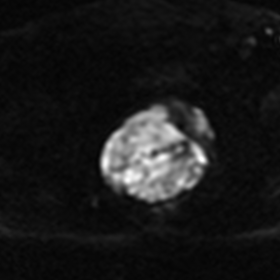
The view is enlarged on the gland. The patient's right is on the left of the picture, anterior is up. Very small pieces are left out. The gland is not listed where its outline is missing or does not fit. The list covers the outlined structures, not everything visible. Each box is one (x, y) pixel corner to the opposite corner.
Findings: Prostate MRI, high b-value DWI (b = 2000). Position of the prostate gland: box (88, 94) to (226, 216). The lesion lies in the gland on both sides of the midline: box (97, 101) to (214, 206). It occupies about 65% of the gland on this slice.